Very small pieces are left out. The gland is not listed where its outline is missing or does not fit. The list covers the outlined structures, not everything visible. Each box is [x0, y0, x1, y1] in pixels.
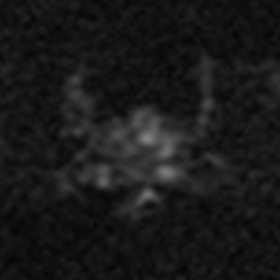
- DWI of the prostate at b = 1500 s/mm², axial slice.
- The prostate gland is at box [68, 100, 208, 199].
- The lesion lies in the left side of the gland: box [127, 115, 189, 185]. It occupies about 30% of the gland on this slice. It is hyperintense to the adjacent prostate tissue.